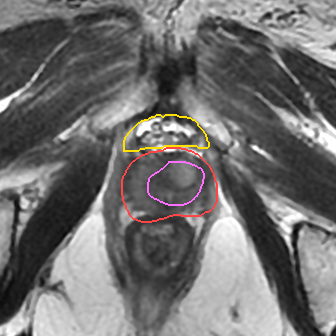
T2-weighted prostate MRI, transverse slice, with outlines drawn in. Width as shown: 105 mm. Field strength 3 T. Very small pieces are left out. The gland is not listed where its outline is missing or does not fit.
{"magenta": "central gland", "yellow": "periprostatic adipose tissue", "red": "prostate gland"}